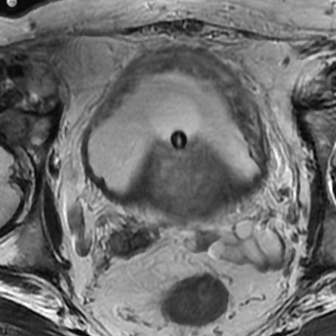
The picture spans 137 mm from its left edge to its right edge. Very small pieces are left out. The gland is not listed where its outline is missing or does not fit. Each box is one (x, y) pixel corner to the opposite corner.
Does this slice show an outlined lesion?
Yes, one.
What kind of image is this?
Axial T2-weighted MRI of the prostate.
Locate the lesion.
Box (107, 225) to (155, 259).
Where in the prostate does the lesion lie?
In the prostate region, right of the midline.